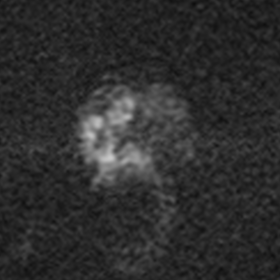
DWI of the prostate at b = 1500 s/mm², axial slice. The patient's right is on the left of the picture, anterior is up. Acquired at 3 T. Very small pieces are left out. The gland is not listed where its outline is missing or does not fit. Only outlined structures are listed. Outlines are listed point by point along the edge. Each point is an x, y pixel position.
- The prostate is at outline (110, 80) (158, 80) (174, 85) (186, 97) (195, 115) (195, 144) (190, 156) (176, 172) (156, 184) (118, 186) (103, 183) (78, 153) (76, 131) (80, 109) (97, 85).
- The lesion (right side of the gland): outline (115, 92) (135, 92) (138, 117) (129, 134) (142, 138) (154, 151) (156, 165) (111, 177) (94, 162) (83, 140) (83, 118). It takes up about 40% of the gland's cross-section. It is markedly hyperintense to the adjacent prostate tissue.